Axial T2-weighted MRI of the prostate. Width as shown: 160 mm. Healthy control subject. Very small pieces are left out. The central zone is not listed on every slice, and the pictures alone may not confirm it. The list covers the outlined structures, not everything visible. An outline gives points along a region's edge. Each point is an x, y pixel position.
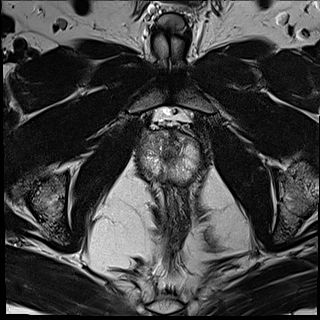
Findings: The peripheral zone lies on both sides: on the right at outline 156,131 163,131 161,145 157,149 157,153 163,165 163,173 161,177 150,177 140,166 140,154 145,140; on the left at outline 184,134 195,140 201,149 201,162 191,180 181,177 175,168 176,163 181,162 185,157 183,144 179,140 179,136. Position of the transition zone (TZ): outline 163,140 182,144 184,158 176,163 163,162 157,153. The anterior fibromuscular stroma is at outline 167,131 174,131 177,135 177,140 166,139 164,134. On this slice the prostate is 31 mm wide and 25 mm front to back. About 20% of the gland's area here is transition zone. The peripheral zone has higher T2 signal than the transition zone.